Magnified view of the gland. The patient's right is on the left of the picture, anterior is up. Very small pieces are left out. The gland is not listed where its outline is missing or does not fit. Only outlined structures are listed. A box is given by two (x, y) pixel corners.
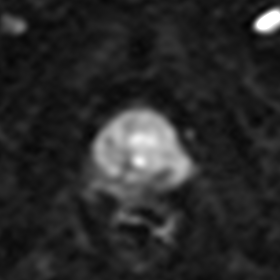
DWI of the prostate at b = 1500 s/mm², axial slice. Position of the prostate gland: box (79, 103)-(200, 213). No lesion is outlined on this slice.